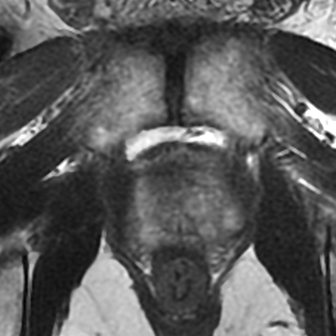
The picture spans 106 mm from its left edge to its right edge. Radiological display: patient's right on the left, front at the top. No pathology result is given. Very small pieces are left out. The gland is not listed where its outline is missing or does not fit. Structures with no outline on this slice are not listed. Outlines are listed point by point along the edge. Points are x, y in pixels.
Prostate MRI, axial T2-weighted image. Prostate gland: outline 178,141 207,141 223,151 246,210 241,233 195,249 162,248 142,237 130,200 130,157. Periprostatic fat: outline 186,124 210,124 226,129 228,145 215,141 163,142 123,157 123,144 130,135 152,126. It is outlined anterior to the prostate. Fat-to-gland area ratio on this slice: about 0.2. The lesion lies in the right anterior gland: outline 166,144 187,147 195,157 195,169 184,182 160,185 138,166 139,154. Size on this slice: 18 x 12 mm. Relative to the tissue around it, it is mildly hypointense. On this slice the prostate is 37 mm wide and 34 mm front to back.